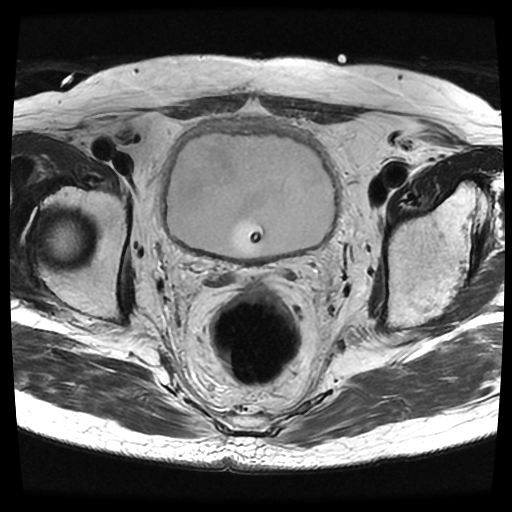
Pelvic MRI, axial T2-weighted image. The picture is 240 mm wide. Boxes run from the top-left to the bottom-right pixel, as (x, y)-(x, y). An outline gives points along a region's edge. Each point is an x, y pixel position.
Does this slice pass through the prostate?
This slice does not pass through the prostate. The slice is superior to the prostate base.